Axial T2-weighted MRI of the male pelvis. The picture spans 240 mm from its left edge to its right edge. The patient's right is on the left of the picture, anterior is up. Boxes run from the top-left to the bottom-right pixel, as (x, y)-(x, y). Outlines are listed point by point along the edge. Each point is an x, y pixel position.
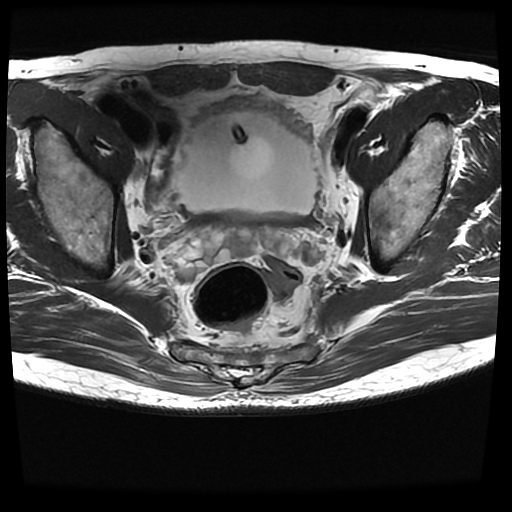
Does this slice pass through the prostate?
No. The slice lies above the base of the gland.